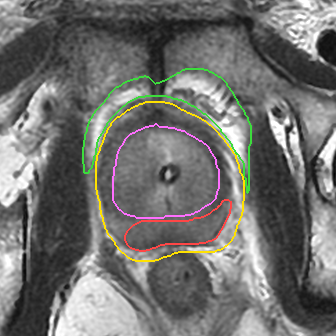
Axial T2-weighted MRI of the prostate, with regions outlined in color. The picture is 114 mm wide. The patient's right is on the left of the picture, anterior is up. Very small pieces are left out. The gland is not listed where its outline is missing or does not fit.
Magenta: the central gland. Green: the periprostatic adipose tissue. Yellow: the prostate. Outlined in red: a lesion in the posterior peripheral zone on both sides of the midline.
This slice is at the mid-gland. On this slice the prostate is 50 mm wide and 53 mm front to back. The central gland makes up about 45% of the gland's cross-section.